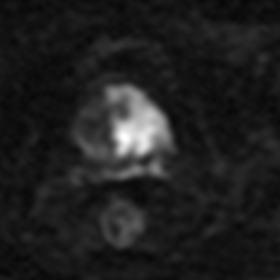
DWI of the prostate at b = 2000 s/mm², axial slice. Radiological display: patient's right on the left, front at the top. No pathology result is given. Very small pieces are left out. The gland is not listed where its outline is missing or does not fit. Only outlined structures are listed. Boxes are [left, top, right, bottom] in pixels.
The prostate is at box [68, 77, 182, 187]. The lesion is in the left side of the gland, crossing the midline, at box [109, 95, 171, 162]. It takes up about 30% of the gland's cross-section. Relative to the tissue around it, it is markedly hyperintense.